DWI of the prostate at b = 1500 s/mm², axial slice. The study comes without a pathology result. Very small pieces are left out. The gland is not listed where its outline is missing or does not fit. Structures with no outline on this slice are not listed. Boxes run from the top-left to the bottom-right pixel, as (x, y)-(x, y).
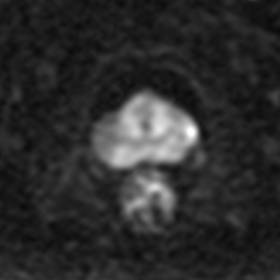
{"prostate gland": "box (86, 81)-(219, 173)", "lesion": "left side of the gland; box (178, 112)-(205, 153)"}